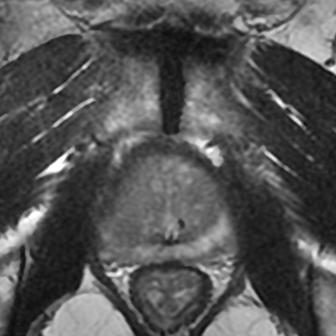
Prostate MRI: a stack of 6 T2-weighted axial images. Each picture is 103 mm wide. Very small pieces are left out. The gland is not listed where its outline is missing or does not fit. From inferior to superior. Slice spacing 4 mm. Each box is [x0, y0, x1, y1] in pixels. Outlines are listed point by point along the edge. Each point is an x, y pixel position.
Picture 1, apex. Periprostatic fat: outline 146,123 157,123 165,131 179,126 199,130 225,148 228,153 225,166 222,169 213,167 207,160 196,156 181,143 150,138 129,156 113,176 109,176 110,157 118,140 132,129.
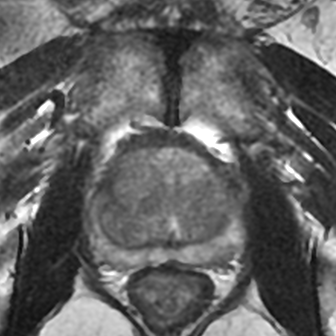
Picture 2, apex. The periprostatic fat is at outline 127,108 159,112 170,117 185,111 200,111 213,115 223,122 234,137 240,152 240,162 232,162 204,137 194,132 172,126 151,126 124,138 108,149 95,167 86,190 82,191 81,160 89,136 106,118. The lesion is in the right central gland, at box [106, 176, 132, 217].
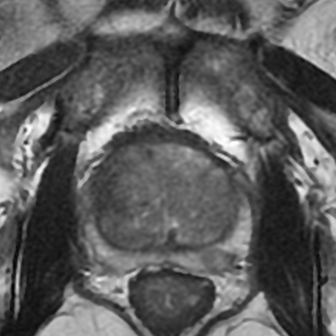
Picture 3, mid-gland. Periprostatic fat: outline 135,80 148,80 148,87 173,115 179,114 182,93 188,85 197,82 211,85 243,122 251,141 249,158 241,159 205,138 145,121 109,138 83,178 71,182 71,166 79,141 112,97. The lesion (right central gland): box [103, 178, 139, 228].
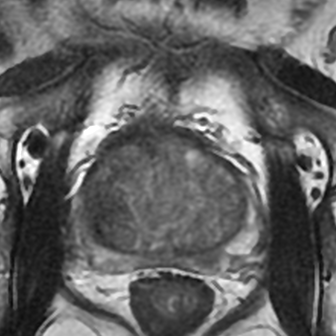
Picture 4, mid-gland. The periprostatic fat is at outline 124,62 150,65 175,83 199,71 235,74 266,123 270,200 224,149 187,123 153,112 130,117 106,135 69,188 60,188 66,143 82,101 108,71. The lesion is in the right posterior central gland, at box [89, 182, 132, 234].
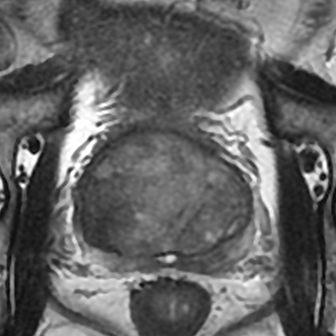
Picture 5, base. Periprostatic fat: outline 86,73 110,80 128,102 190,108 215,102 237,74 252,82 269,122 280,202 280,239 270,269 264,268 264,208 247,172 209,144 147,117 116,134 85,169 75,191 72,220 78,271 70,267 57,226 56,165 72,89. The lesion (right central gland): box [83, 178, 130, 242].
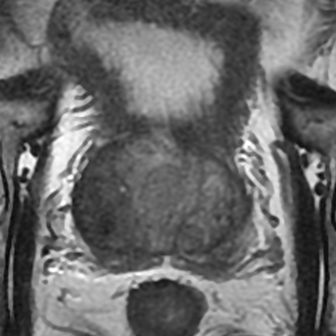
Picture 6, base. The lesion (right side of the gland): box [74, 170, 126, 239].
The gland measures 59 x 50 x 24 mm (transverse x anteroposterior x craniocaudal), with an outlined volume of about 45 mL. The lesion: right central gland, apex to base, outlined on pictures 2 to 6, about 3.4 mL; hypointense to the adjacent tissue on picture 6. The outlined periprostatic fat has a volume of about 15 mL, 0.3 times that of the gland.